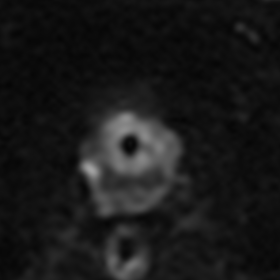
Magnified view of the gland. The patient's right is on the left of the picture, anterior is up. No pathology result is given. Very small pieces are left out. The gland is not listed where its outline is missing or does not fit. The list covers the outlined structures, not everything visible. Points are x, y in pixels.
- Axial diffusion-weighted MRI of the prostate (b = 1500 s/mm²).
- The lesion (prostate region, across the midline): (128, 142).